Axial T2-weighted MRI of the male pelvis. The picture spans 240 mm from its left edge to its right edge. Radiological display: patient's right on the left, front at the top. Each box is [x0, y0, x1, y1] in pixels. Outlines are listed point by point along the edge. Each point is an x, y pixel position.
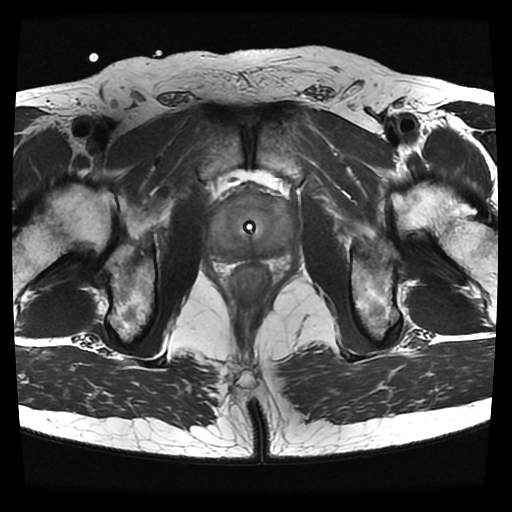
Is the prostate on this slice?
Yes.
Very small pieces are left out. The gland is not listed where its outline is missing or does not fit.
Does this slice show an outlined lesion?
Yes, one.
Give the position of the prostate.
Box [203, 188, 298, 264].
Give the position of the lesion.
Box [207, 204, 237, 258].
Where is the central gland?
Box [223, 199, 278, 246].
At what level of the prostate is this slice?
Mid-gland.
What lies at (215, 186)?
The periprostatic adipose tissue.
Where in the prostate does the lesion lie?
In the right peripheral zone.